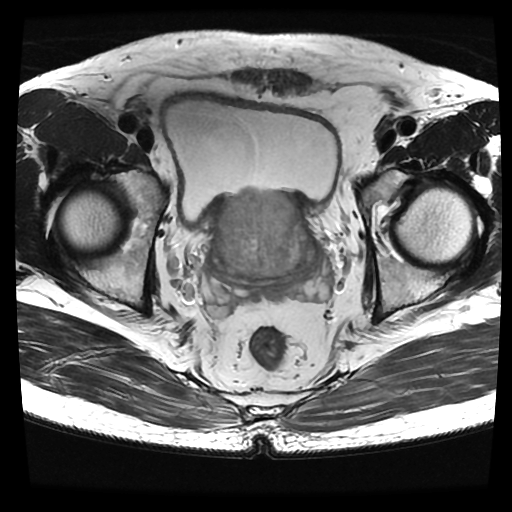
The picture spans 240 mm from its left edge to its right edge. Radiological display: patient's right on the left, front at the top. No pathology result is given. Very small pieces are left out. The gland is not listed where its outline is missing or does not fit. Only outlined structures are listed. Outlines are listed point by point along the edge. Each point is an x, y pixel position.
Findings: Prostate MRI, axial T2-weighted image. The slice passes through the prostate at the base. The prostate gland is at outline 252,183 280,186 293,194 321,236 326,260 306,284 242,290 206,270 209,227 220,202 237,187. Position of the central gland: outline 252,186 276,189 299,208 318,249 310,267 285,280 263,280 239,277 217,260 216,215 235,192. This slice has no outlined lesion. The central gland makes up about 75% of the gland's cross-section.